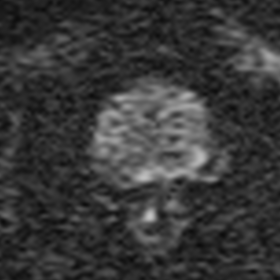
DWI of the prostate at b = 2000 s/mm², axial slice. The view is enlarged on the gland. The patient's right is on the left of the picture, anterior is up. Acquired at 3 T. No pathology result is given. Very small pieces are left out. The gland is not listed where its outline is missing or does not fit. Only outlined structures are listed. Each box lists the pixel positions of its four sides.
The prostate gland is at box left=90, top=78, right=219, bottom=188. This slice has no outlined lesion.